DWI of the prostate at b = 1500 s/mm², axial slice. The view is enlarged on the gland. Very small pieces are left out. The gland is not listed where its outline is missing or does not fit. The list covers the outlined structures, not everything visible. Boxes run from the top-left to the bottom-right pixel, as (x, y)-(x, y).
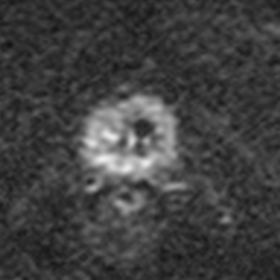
Prostate gland: box (76, 90)-(172, 189). This slice has no outlined lesion.